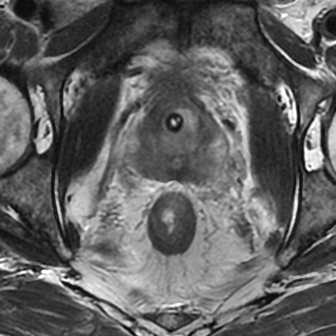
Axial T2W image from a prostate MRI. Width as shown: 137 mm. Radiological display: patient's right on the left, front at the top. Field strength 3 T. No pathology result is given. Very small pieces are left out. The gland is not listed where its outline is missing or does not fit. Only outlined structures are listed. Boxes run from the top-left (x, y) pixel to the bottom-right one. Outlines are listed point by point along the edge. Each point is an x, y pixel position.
The slice passes through the prostate at the mid-gland. Position of the prostate gland: box (108, 74) to (243, 202). Position of the periprostatic adipose tissue: outline 159,37 175,40 186,51 199,44 223,48 246,73 254,109 252,138 257,186 251,194 243,194 247,159 239,130 220,90 191,72 170,71 144,85 118,118 105,157 97,213 90,222 79,223 71,214 66,191 72,181 91,167 103,125 127,70 137,55. It is outlined anterior to and on both sides of the prostate. The lesion lies in the right side of the gland, in 2 parts on this slice, not all on that side: box (139, 94) to (180, 184); box (198, 108) to (221, 146). It is hypointense to the adjacent prostate tissue.